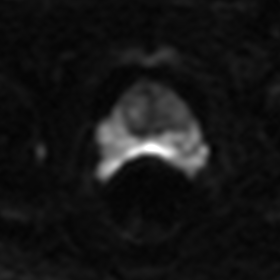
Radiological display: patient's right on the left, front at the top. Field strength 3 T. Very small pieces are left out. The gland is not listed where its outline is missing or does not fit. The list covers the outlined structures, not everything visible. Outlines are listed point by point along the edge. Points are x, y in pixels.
DWI of the prostate at b = 1500 s/mm², axial slice. Position of the prostate gland: outline 133,73 169,80 202,110 212,133 212,174 204,185 191,185 158,166 147,166 134,170 112,191 91,190 88,129 101,103. The lesion lies in the gland on both sides of the midline: outline 114,106 128,106 147,133 191,115 205,132 205,165 198,172 187,172 169,157 141,156 122,175 98,178 94,171 97,137. It occupies about 45% of the gland on this slice. Relative to the tissue around it, it is markedly hyperintense.